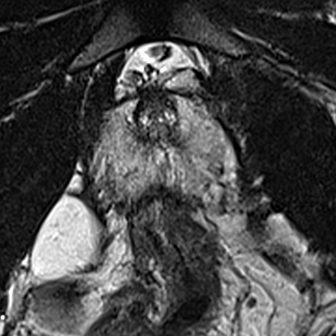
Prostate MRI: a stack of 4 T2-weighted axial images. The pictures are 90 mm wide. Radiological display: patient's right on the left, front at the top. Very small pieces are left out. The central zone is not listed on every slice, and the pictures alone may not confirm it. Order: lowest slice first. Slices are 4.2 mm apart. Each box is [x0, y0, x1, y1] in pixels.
Picture 1. The peripheral zone (PZ) is at box [101, 95, 226, 207].
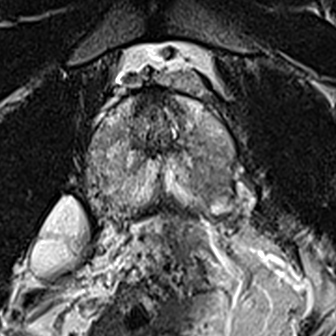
Picture 2. Position of the transition zone (TZ): box [129, 105, 191, 161].
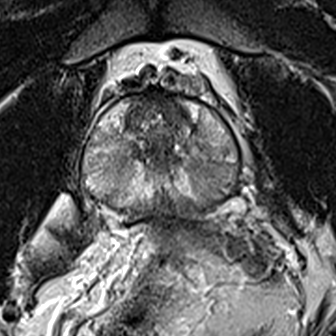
Picture 3. Transition zone (TZ): box [127, 116, 194, 172].
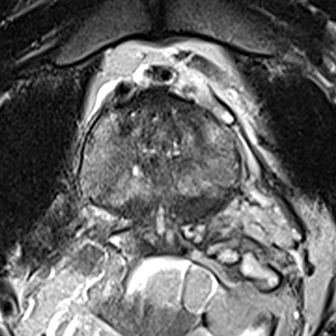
Picture 4. Position of the transition zone (TZ): box [122, 114, 207, 185].
Largest cross-section: about 42 x 35 mm (transverse x anteroposterior). About 20% of the outlined gland is transition zone. The peripheral zone accounts for about 70% of the outlined gland volume.